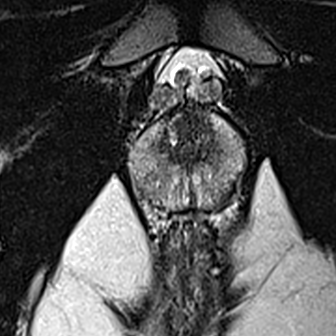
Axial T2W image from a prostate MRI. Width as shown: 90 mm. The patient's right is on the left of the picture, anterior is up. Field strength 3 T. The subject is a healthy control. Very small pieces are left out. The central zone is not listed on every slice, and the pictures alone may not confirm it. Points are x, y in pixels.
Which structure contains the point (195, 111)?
The anterior fibromuscular stroma.
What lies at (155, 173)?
The peripheral zone.
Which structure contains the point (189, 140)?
The transition zone.